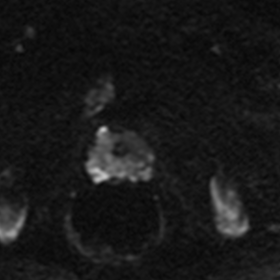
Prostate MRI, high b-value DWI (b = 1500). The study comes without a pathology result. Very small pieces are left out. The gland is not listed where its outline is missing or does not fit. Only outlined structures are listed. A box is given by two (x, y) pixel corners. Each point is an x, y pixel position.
Position of the prostate: box (77, 120)-(161, 193). The lesion is in the right posterior gland, at (96, 172). Relative to the tissue around it, it is markedly hyperintense.